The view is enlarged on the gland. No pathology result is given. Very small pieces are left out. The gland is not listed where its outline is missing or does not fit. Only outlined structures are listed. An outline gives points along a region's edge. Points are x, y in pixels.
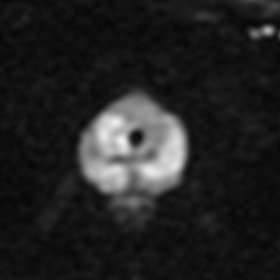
Axial diffusion-weighted MRI of the prostate (b = 1500 s/mm²). Position of the prostate gland: outline 118,85 155,85 173,93 196,129 193,178 163,208 97,205 77,175 73,144 84,115. The lesion is in the gland on both sides of the midline, in 2 parts on this slice, at outline 114,108 127,115 131,138 127,153 115,159 127,162 132,178 123,193 104,193 88,173 88,156 95,148 96,119; outline 167,114 181,119 181,164 173,175 139,182 134,176 135,155 163,137 163,119. It occupies about 40% of the gland on this slice. It is markedly hyperintense to the adjacent prostate tissue.